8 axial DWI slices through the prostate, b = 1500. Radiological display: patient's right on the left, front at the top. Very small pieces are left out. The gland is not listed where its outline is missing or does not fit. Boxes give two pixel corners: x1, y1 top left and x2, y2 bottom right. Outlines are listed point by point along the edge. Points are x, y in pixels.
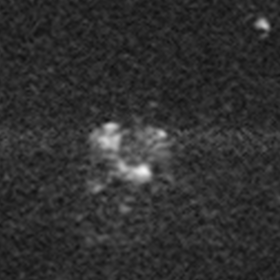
Picture 1. Position of the prostate: box x1=83 y1=112 x2=176 y2=194. The lesion is in the right side of the gland, crossing the midline, at box x1=92 y1=119 x2=158 y2=188.
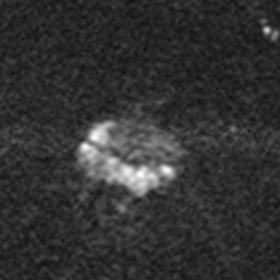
Picture 2. The prostate is at box x1=67 y1=114 x2=189 y2=201. The lesion (gland on both sides of the midline): outline 83,139 96,139 133,163 171,159 176,162 176,176 142,197 119,185 107,185 87,174 76,163 76,146.
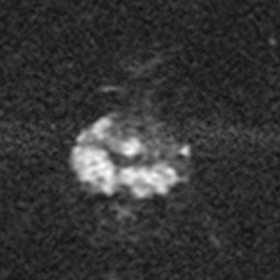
Picture 3. The prostate is at box x1=63 y1=108 x2=198 y2=210. The lesion lies in the posterior gland on both sides of the midline: box x1=69 y1=141 x2=189 y2=201.
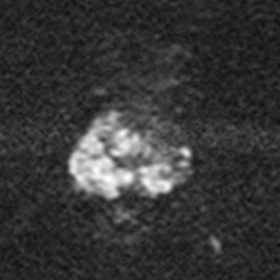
Picture 4. The prostate is at box x1=63 y1=101 x2=200 y2=203. The lesion (right side of the gland): box x1=69 y1=110 x2=136 y2=199.
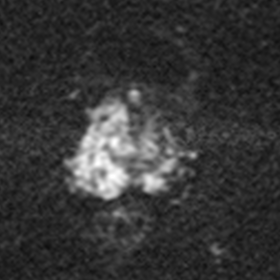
Picture 5. Prostate: box x1=65 y1=83 x2=198 y2=210. The lesion (right side of the gland): box x1=72 y1=94 x2=136 y2=203.
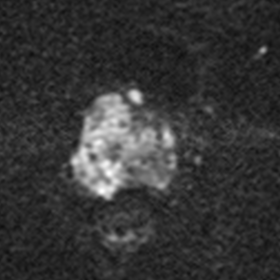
Picture 6. Position of the prostate: box x1=60 y1=83 x2=183 y2=205. The lesion (right side of the gland): box x1=69 y1=92 x2=134 y2=199.
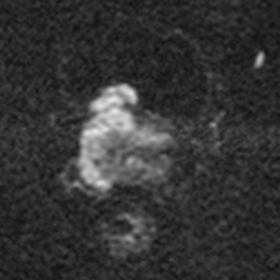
Picture 7. Prostate: box x1=78 y1=83 x2=176 y2=194. The lesion is in the right anterior gland, crossing the midline, at box x1=83 y1=90 x2=140 y2=139.
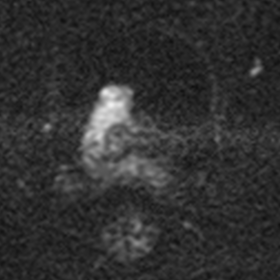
Picture 8. Prostate: box x1=74 y1=74 x2=187 y2=192. The lesion lies in the right side of the gland: box x1=78 y1=79 x2=140 y2=168.
- The lesion is in the right side of the gland, crossing the midline, on pictures 1 to 8; markedly hyperintense to the adjacent tissue on picture 5.